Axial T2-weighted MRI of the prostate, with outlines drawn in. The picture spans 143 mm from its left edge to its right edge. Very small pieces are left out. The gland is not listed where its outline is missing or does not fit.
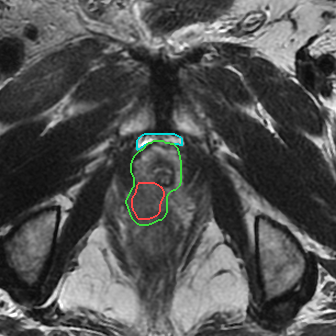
- Outlined in cyan: the periprostatic fat.
- The green line outlines the prostate.
- Red: a lesion in the right posterior gland.
Level: apex.